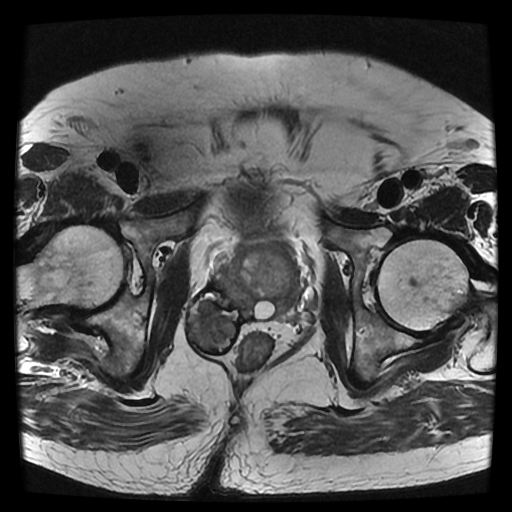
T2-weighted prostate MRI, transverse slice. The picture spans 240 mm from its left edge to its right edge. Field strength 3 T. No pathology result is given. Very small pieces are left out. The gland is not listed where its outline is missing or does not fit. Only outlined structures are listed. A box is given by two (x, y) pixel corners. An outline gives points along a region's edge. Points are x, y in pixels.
Findings: Level: mid-gland. Position of the prostate: box (189, 234)-(298, 351). The periprostatic adipose tissue appears in 2 pieces: (219, 188); outline (286, 183) (311, 191) (325, 231) (322, 286) (304, 304) (297, 259) (272, 225) (273, 194). It is outlined around the prostate, on both sides of the midline, more on the left. Fat-to-gland area ratio on this slice: about 0.6. The lesion (right side of the gland): outline (243, 246) (242, 274) (258, 295) (250, 315) (240, 313) (233, 319) (229, 343) (221, 349) (205, 348) (192, 334) (192, 310) (201, 296) (220, 291) (220, 279). Size on this slice: 51 x 24 mm. It occupies about 45% of the gland on this slice. The gland measures 51 mm transverse by 55 mm anteroposterior on this slice.